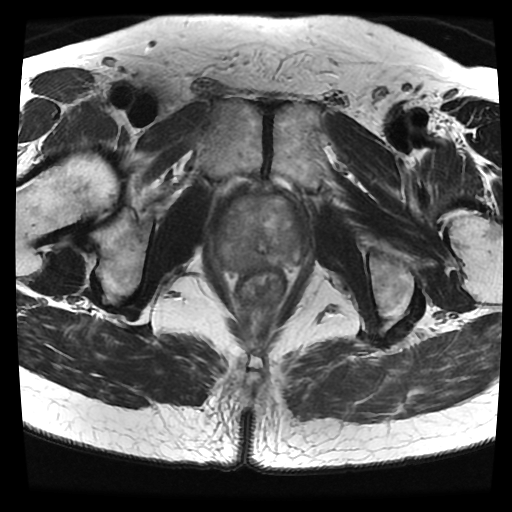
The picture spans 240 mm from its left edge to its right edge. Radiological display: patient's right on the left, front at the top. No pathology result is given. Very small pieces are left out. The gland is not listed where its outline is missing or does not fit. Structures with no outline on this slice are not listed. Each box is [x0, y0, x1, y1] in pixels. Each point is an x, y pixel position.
- Prostate MRI, axial T2-weighted image.
- This slice is at the apex.
- Prostate gland: box [208, 192, 309, 273].
- The periprostatic fat appears in 2 pieces: (235, 180); (281, 179). It lies anterior to the gland. Anterior midline fat thickness: 4 mm.
- No lesion is outlined on this slice.
- The gland measures 47 mm transverse by 38 mm anteroposterior on this slice.